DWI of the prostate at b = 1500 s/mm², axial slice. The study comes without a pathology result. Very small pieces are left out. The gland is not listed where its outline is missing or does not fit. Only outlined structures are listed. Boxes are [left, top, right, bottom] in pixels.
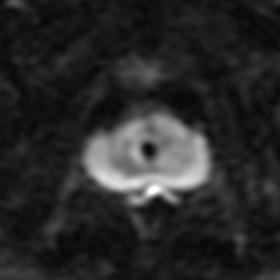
- The prostate gland is at box [77, 111, 217, 203].
- No lesion is outlined on this slice.